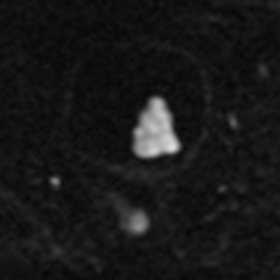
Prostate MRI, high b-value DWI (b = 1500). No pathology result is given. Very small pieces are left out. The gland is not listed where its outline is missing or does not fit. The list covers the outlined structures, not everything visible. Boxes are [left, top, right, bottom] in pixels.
{"lesion": "prostate region, mostly left of the midline; box [126, 89, 186, 166]"}